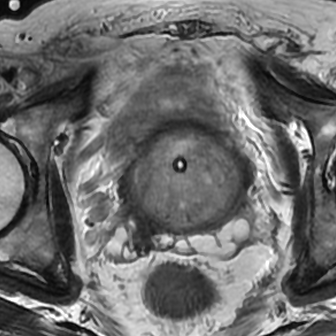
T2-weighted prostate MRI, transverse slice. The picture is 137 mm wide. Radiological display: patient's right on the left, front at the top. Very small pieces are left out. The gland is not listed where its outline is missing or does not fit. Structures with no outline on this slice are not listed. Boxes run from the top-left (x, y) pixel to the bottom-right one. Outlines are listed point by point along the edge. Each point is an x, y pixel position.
The slice passes through the prostate at the mid-gland. Position of the prostate gland: box (117, 120) to (256, 260). Position of the central gland: box (128, 127) to (244, 230). The periprostatic adipose tissue appears in 2 pieces: outline 100,115 111,119 110,144 127,155 111,171 120,220 103,252 88,259 73,200 72,160 81,131; outline 248,103 256,103 262,111 269,133 294,179 296,229 284,250 258,226 259,166 237,138 234,125 237,107. It lies on both sides of the gland. The lesion lies in the right posterior peripheral zone: outline 132,206 163,230 162,236 152,237 153,250 150,253 140,254 132,248 134,232 137,228 137,224 130,212. It measures 20 x 13 mm. Relative to the tissue around it, it is hypointense. On this slice the prostate is 57 mm wide and 57 mm front to back. The central gland makes up about 70% of the gland's cross-section.